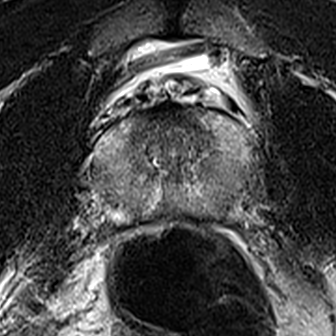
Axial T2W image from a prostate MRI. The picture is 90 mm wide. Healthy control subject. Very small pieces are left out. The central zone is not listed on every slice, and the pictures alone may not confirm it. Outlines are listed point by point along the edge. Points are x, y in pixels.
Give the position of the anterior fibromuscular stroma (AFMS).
Outline (167, 102) (183, 102) (192, 106) (198, 115) (166, 117) (155, 121) (143, 121) (139, 117) (139, 110).
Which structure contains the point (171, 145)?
The transition zone (TZ).
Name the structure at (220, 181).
The peripheral zone.